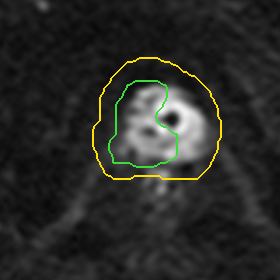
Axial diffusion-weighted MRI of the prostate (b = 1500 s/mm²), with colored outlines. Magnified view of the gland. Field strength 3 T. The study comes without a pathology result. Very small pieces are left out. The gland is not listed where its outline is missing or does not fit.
{"yellow": "prostate gland", "green": "a lesion in the right side of the gland, crossing the midline"}